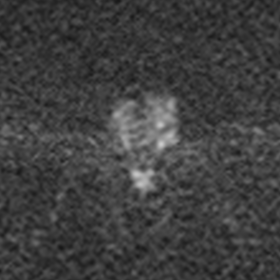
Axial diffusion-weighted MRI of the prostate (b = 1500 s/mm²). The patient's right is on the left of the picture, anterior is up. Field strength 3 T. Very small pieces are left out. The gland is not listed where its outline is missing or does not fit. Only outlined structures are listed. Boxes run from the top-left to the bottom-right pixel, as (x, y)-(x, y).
Position of the prostate: box (109, 86)-(188, 157). No lesion is outlined on this slice.